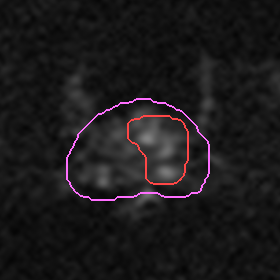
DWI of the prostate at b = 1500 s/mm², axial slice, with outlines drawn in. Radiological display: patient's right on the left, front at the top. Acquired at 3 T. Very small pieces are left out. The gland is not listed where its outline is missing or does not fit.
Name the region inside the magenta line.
The prostate.
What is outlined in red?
A lesion in the left side of the gland.